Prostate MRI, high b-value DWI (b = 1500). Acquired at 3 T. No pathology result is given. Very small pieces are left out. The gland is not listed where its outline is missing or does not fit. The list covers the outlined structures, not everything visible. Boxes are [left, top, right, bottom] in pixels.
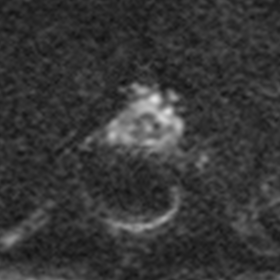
The prostate gland is at box [100, 86, 192, 159]. The lesion is in the left anterior gland, at box [140, 94, 187, 134]. Relative to the tissue around it, it is hyperintense.